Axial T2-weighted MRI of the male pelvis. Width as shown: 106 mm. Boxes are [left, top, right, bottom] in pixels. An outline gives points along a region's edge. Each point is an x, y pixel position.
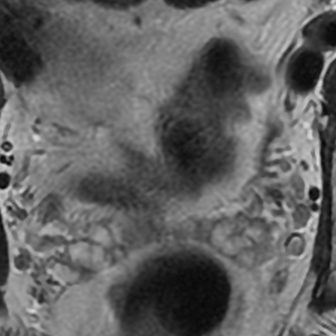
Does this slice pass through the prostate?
No. The slice is superior to the prostate base.